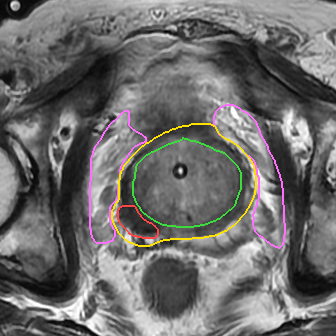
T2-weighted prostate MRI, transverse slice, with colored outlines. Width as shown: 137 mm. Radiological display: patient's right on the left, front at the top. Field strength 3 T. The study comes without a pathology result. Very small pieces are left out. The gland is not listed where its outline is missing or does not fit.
Outlines: Green: the central gland. Outlined in magenta: the periprostatic fat. Outlined in yellow: the prostate gland. Red: a lesion in the right posterior peripheral zone.
Level: mid-gland. The lesion is markedly hypointense to the adjacent prostate tissue. The gland measures 58 mm transverse by 49 mm anteroposterior on this slice.